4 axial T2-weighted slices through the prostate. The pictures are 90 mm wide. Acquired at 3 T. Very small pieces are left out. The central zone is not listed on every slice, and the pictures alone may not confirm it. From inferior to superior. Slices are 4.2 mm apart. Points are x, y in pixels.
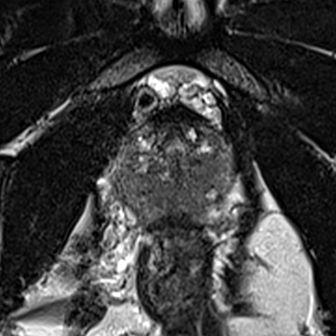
Picture 1. Position of the peripheral zone: (146, 193).
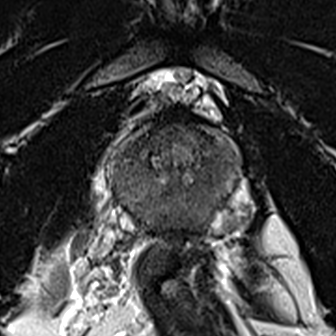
Picture 2. Position of the transition zone: (179, 155).
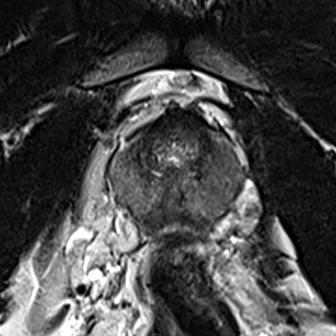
Picture 3. Transition zone: (175, 150).
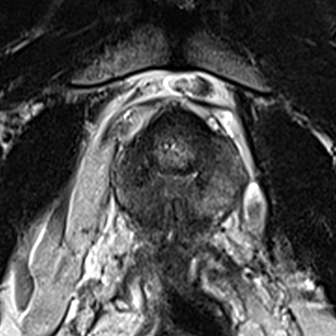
Picture 4. The transition zone is at (177, 152).
Summary: At its widest the gland measures about 34 mm transverse by 31 mm anteroposterior. The transition zone accounts for about 20% of the outlined gland volume.